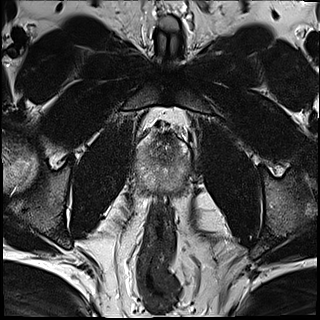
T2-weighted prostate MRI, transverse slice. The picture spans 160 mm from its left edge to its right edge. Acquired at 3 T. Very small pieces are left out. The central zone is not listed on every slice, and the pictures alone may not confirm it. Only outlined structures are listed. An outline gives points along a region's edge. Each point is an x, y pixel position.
The peripheral zone lies on both sides: on the right at outline 149,135 152,135 152,141 150,144 149,156 151,160 163,171 163,179 159,185 151,191 140,184 137,174 138,153 143,141; on the left at outline 179,141 183,141 188,145 190,154 189,168 181,188 170,182 166,176 168,168 172,167 182,156 183,152. The transition zone (TZ) is at outline 165,138 181,147 181,156 173,167 157,164 150,158 152,144. The anterior fibromuscular stroma (AFMS) is at outline 161,132 170,133 172,139 156,140 156,135. The peripheral zone has higher T2 signal than the transition zone.